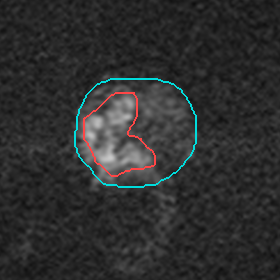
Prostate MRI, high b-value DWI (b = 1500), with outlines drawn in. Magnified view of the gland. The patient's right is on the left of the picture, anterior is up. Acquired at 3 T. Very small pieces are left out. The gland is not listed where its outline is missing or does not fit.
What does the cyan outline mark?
The prostate.
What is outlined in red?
A lesion in the right side of the gland.
Relative to the tissue around it, the lesion is markedly hyperintense.